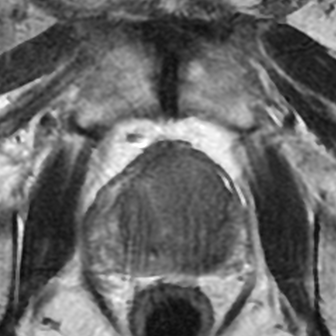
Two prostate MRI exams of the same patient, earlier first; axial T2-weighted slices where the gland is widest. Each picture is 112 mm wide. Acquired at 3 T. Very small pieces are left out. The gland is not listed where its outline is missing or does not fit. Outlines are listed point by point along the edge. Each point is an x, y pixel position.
Prostate: outline (170, 139) (188, 139) (217, 155) (241, 186) (255, 218) (258, 254) (251, 270) (232, 282) (194, 284) (91, 274) (80, 230) (87, 198) (110, 173).
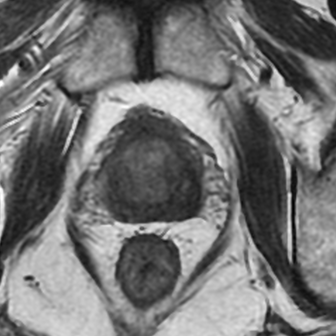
The prostate is at outline (137, 106) (178, 113) (216, 149) (230, 192) (224, 215) (190, 232) (150, 234) (97, 234) (77, 219) (74, 186) (92, 150).
- The gland's cross-section has decreased from 59 x 48 mm to 52 x 42 mm (transverse x anteroposterior).